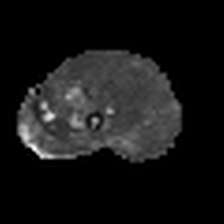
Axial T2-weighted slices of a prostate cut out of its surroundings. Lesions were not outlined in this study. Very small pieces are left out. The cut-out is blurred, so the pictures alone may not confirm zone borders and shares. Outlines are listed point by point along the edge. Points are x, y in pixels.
Picture 1. The central gland is at outline (88, 49) (126, 49) (159, 66) (175, 92) (159, 128) (101, 149) (72, 145) (39, 127) (39, 85) (67, 58).
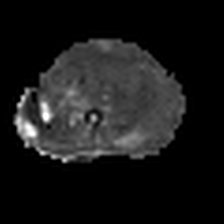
Picture 2. The central gland is at outline (90, 38) (136, 42) (171, 79) (161, 86) (160, 113) (124, 141) (71, 141) (39, 116) (39, 74) (63, 50).
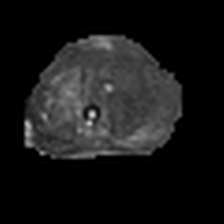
Picture 3. Central gland: outline (92, 35) (125, 36) (158, 61) (159, 105) (136, 132) (75, 140) (48, 128) (41, 118) (40, 74) (67, 43).
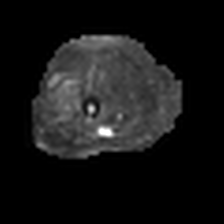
Picture 4. The central gland is at outline (84, 35) (126, 35) (155, 58) (159, 102) (140, 128) (105, 140) (67, 140) (51, 132) (40, 116) (40, 81) (48, 62) (63, 43).
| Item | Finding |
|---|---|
| Central gland | about 70% of the outlined gland |